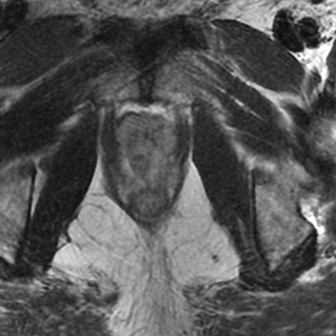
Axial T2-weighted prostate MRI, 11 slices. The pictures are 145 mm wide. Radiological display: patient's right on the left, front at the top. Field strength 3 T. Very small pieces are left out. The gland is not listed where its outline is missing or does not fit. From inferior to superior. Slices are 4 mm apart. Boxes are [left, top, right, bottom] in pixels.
Picture 1, apex. The prostate gland is at box [108, 108, 184, 193]. The lesion is in the anterior gland on both sides of the midline, in 2 parts on this slice, at box [116, 112, 148, 151]; box [153, 122, 178, 156].
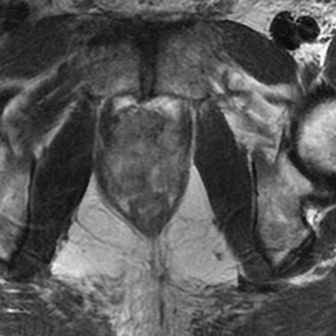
Picture 2, apex. Prostate gland: box [101, 103, 190, 195]. The lesion lies in the anterior gland on both sides of the midline: box [108, 107, 184, 153].
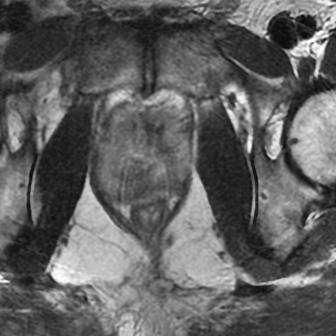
Picture 3, apex. Prostate gland: box [95, 102, 194, 200]. The lesion lies in the left anterior gland: box [138, 109, 188, 150].
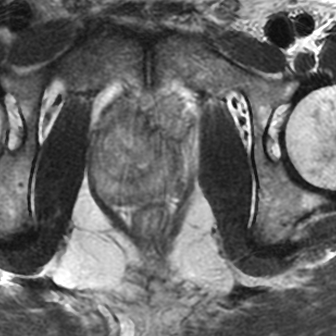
Picture 4, mid-gland. Prostate gland: box [89, 90, 200, 207]. The lesion is in the anterior gland on both sides of the midline, at box [98, 95, 194, 142].
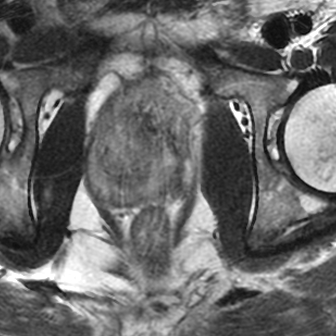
Picture 5, mid-gland. Prostate gland: box [85, 74, 201, 208]. The lesion lies in the left side of the gland: box [167, 112, 192, 162].
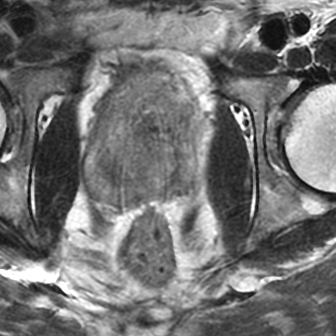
Picture 6, mid-gland. Prostate gland: box [86, 69, 202, 214]. The lesion lies in the left side of the gland: box [165, 101, 197, 194].
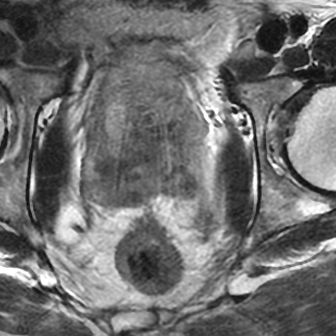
Picture 7, mid-gland. The prostate gland is at box [77, 62, 215, 218]. The lesion lies in the posterior gland on both sides of the midline: box [81, 139, 200, 212].
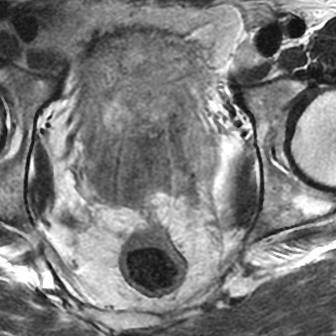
Picture 8, mid-gland. Position of the prostate gland: box [77, 74, 218, 209]. The lesion is in the gland on both sides of the midline, at box [92, 113, 198, 201].
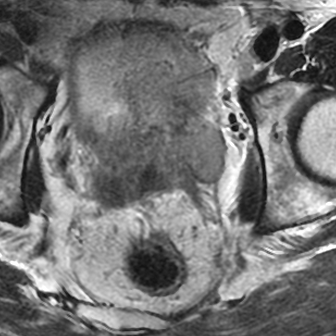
Picture 9. The lesion (prostate region, across the midline): box [85, 109, 228, 205].
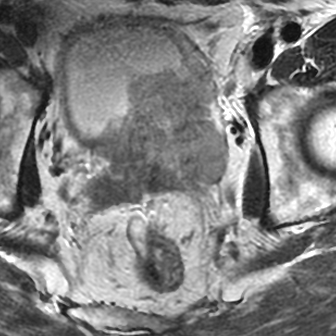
Picture 10. The lesion is in the prostate region, mostly left of the midline, in 2 parts on this slice, at box [83, 164, 184, 213]; box [116, 69, 230, 183].
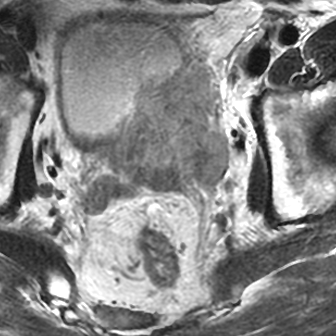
Picture 11. The lesion lies in the prostate region, mostly left of the midline, in 2 parts on this slice: box [82, 170, 143, 217]; box [113, 60, 233, 190].
Prostate: 60 mm transverse, 68 mm anteroposterior, 44 mm craniocaudal; outlined volume about 93 mL. The lesion is in the prostate region, across the midline, on pictures 1 to 11, about 45 mL. The outlined periprostatic adipose tissue has a volume of about 24 mL, 0.3 times that of the gland.